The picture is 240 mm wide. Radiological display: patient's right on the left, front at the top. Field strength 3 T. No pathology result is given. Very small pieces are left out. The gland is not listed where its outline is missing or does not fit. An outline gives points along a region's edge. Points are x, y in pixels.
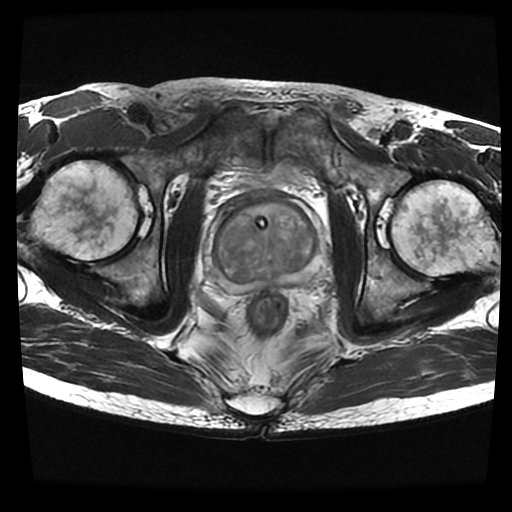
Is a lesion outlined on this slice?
No.
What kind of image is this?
T2-weighted prostate MRI, transverse slice.
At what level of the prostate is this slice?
Mid-gland.
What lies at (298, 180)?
The periprostatic fat.
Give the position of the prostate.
Outline 270,190 294,194 317,212 331,237 332,267 305,290 270,288 229,295 205,276 203,238 225,201.
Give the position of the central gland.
Outline 266,199 285,200 305,212 317,233 318,254 300,275 233,285 216,264 215,232 241,207.